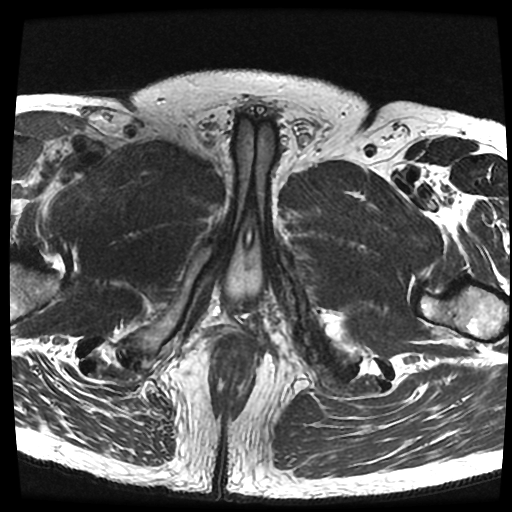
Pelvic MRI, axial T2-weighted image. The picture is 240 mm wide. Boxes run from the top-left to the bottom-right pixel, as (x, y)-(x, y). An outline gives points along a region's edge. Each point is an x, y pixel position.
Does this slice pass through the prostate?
The prostate is not on this slice. The slice is inferior to the prostate apex.